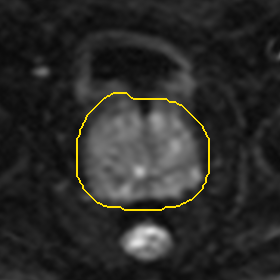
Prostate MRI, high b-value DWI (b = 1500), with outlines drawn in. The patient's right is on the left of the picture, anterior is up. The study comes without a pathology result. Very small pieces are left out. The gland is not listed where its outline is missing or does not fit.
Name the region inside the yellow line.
The prostate gland.